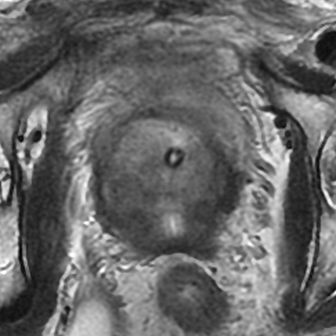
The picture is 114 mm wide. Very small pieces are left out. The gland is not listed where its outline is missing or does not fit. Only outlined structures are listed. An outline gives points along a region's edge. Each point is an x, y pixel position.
- Axial T2-weighted MRI of the prostate.
- The prostate gland is at outline (148, 96) (207, 108) (229, 122) (237, 140) (243, 200) (216, 251) (196, 263) (126, 250) (94, 204) (94, 135) (109, 114).
- Position of the central gland: outline (149, 116) (199, 131) (216, 151) (212, 183) (185, 211) (130, 211) (107, 185) (119, 139).
- Periprostatic adipose tissue, in 2 parts: outline (103, 76) (117, 76) (123, 93) (98, 123) (88, 170) (91, 210) (115, 241) (116, 255) (83, 270) (74, 264) (66, 236) (66, 131) (76, 101); outline (238, 78) (261, 91) (289, 146) (281, 257) (227, 244) (252, 204) (241, 141) (229, 117). It lies on both sides of the gland.
- No lesion is outlined on this slice.
- On this slice the prostate is 51 mm wide and 56 mm front to back.